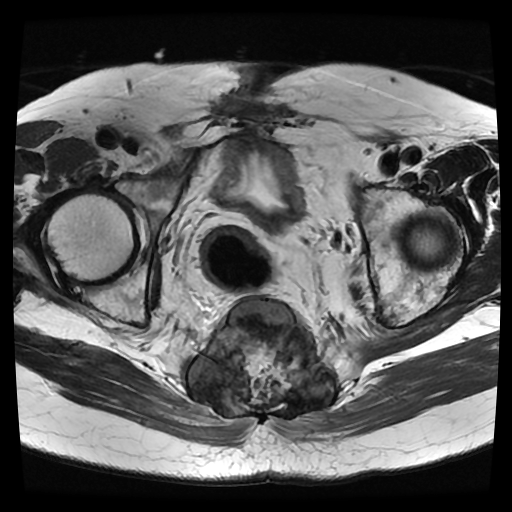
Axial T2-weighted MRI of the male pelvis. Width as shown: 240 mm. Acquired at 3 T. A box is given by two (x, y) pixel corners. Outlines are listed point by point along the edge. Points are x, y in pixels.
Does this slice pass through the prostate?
The prostate is not on this slice. The slice lies above the base of the gland.